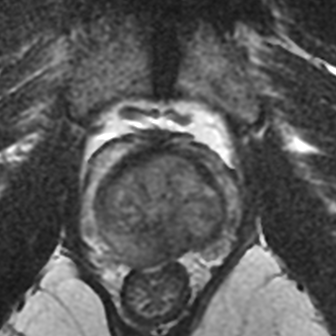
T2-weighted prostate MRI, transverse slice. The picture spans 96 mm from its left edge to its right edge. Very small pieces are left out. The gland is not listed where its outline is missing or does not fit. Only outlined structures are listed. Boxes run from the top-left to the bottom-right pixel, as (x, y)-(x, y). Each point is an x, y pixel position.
- This slice is at the mid-gland.
- Prostate: box (78, 130)-(243, 267).
- Periprostatic adipose tissue: (138, 112). It lies anterior to the gland. In the midline the fat in front of the gland is 9 mm thick. Its area is about 0.3 times that of the gland on this slice.
- The lesion is in the left posterior gland, at (199, 218). Size on this slice: 20 x 15 mm.
- The gland measures 47 mm transverse by 39 mm anteroposterior on this slice.